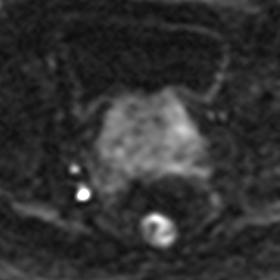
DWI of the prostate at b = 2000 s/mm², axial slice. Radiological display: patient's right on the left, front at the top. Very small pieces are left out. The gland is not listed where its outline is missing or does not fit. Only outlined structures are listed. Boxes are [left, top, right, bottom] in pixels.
Position of the prostate gland: box [90, 83, 211, 185]. No lesion is outlined on this slice.